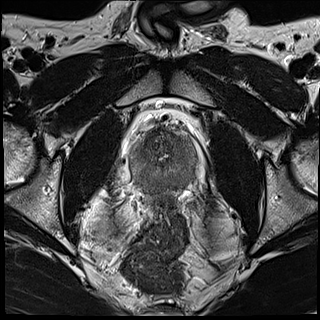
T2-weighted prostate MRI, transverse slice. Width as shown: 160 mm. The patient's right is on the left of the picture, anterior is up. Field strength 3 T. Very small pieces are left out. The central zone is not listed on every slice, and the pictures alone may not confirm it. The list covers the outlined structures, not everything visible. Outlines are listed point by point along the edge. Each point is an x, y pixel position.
- Peripheral zone: right part outline 146,138 144,154 148,160 160,168 161,175 147,191 133,177 130,157 136,142; left part outline 177,136 185,136 195,152 195,171 189,186 184,186 170,170 181,149.
- The transition zone is at outline 155,136 174,138 180,144 180,152 167,165 154,164 145,156 146,143.
- The anterior fibromuscular stroma is at outline 157,131 170,131 173,132 174,136 156,136 151,139 146,138 149,133.